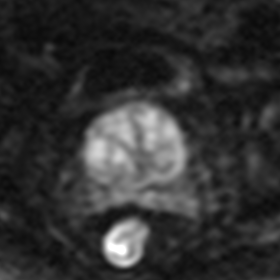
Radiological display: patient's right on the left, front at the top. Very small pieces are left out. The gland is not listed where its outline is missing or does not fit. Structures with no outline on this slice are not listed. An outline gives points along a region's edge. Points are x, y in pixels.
DWI of the prostate at b = 1500 s/mm², axial slice. Position of the prostate gland: outline 120,94 163,98 187,119 197,165 179,187 125,191 102,187 81,172 78,129 92,109. This slice has no outlined lesion.